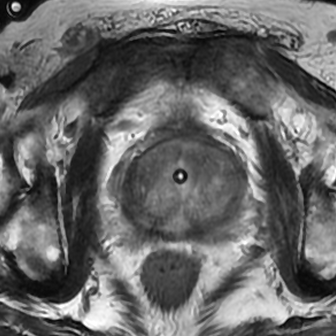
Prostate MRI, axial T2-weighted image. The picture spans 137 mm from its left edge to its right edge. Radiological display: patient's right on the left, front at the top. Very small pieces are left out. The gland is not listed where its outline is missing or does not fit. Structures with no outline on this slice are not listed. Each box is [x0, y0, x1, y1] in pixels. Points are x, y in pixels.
This slice is at the mid-gland. The prostate gland is at box [108, 121, 253, 242]. Position of the periprostatic adipose tissue: (158, 102). It lies anterior to and on both sides of the gland. In the midline the fat in front of the gland is 14 mm thick. Its area is about 0.7 times that of the gland on this slice. The lesion is in the right posterior gland, at (135, 193). Size on this slice: 24 x 14 mm. It is hypointense to the adjacent prostate tissue. On this slice the prostate is 59 mm wide and 49 mm front to back.